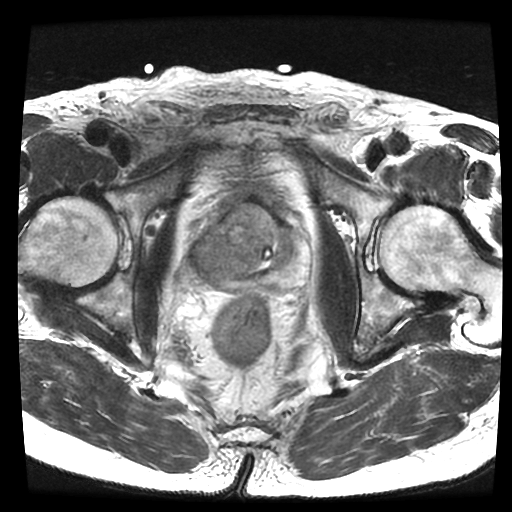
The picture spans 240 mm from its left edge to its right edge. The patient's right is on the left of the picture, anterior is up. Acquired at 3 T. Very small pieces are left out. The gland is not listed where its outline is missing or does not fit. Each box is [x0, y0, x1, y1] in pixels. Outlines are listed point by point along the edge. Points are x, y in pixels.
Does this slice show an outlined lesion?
Yes, one.
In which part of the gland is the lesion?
In the gland on both sides of the midline.
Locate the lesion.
Box [190, 194, 293, 288].
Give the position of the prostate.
Box [189, 192, 311, 294].
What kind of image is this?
Prostate MRI, axial T2-weighted image.
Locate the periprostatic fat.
Outline 221,150 283,151 301,161 322,224 318,277 312,283 313,240 302,211 285,197 268,190 236,189 218,195 210,203 187,250 187,262 202,289 167,311 169,260 190,180 195,167 206,155.